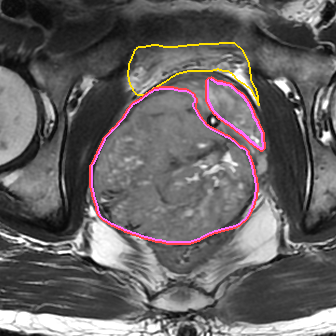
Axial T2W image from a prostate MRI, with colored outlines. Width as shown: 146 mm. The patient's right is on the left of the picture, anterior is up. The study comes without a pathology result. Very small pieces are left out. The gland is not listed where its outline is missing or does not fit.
- The yellow line outlines the periprostatic fat.
- Red: the prostate gland.
- The magenta line outlines a lesion in the gland on both sides of the midline, in 2 parts on this slice.
Level: mid-gland. On this slice the prostate is 75 mm wide and 72 mm front to back.